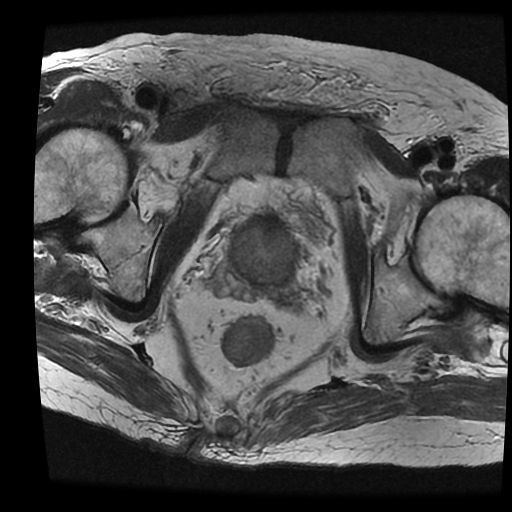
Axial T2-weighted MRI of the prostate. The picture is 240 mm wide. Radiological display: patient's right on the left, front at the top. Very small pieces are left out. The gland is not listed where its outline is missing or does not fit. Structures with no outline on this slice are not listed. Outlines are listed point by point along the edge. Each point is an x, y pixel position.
{"level": "base", "prostate": "outline (259, 210) (284, 214) (302, 252) (299, 279) (278, 292) (248, 286) (227, 261) (230, 233)", "central gland": "outline (259, 215) (275, 216) (295, 248) (292, 274) (275, 285) (247, 277) (232, 255) (238, 228)", "periprostatic fat": "outline (257, 174) (305, 177) (324, 189) (338, 211) (346, 301) (342, 323) (317, 319) (300, 301) (298, 282) (305, 268) (301, 240) (288, 214) (272, 206) (244, 211) (230, 225) (209, 285) (184, 294) (174, 290) (179, 269) (223, 187) (236, 177); anterior to and on both sides of the gland; 16 mm thick in the anterior midline", "lesion": "none outlined", "gland size": "35 x 38 mm (transverse x anteroposterior)"}